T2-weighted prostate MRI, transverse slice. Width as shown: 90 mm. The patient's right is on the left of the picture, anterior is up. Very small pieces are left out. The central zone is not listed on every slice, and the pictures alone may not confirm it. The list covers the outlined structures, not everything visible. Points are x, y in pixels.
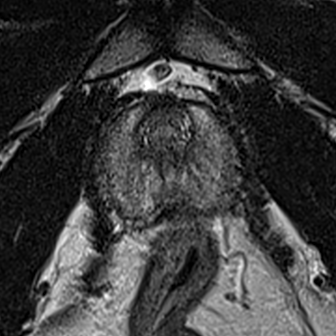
Peripheral zone (PZ): (212, 177). The transition zone (TZ) is at (166, 135). The anterior fibromuscular stroma is at (161, 100). On this slice the prostate is 38 mm wide and 33 mm front to back. The peripheral zone is hyperintense to the transition zone.